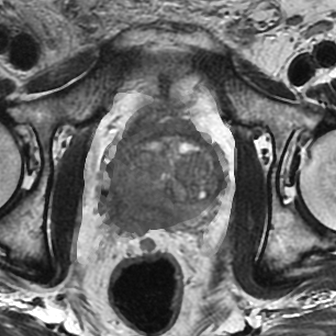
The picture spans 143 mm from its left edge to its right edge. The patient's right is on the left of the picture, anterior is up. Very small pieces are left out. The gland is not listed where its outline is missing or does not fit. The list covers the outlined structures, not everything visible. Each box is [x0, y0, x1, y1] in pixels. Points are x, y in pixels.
- Prostate MRI, axial T2-weighted image.
- The prostate is at box [98, 126, 224, 239].
- The periprostatic adipose tissue appears in 2 pieces: (110, 129); (204, 114). It is outlined on both sides of the prostate.
- The lesion lies in the right posterior gland: box [105, 156, 175, 233]. It measures 35 x 24 mm. It takes up about 30% of the gland's cross-section. Relative to the tissue around it, it is mildly hypointense.
- The gland measures 54 mm transverse by 48 mm anteroposterior on this slice.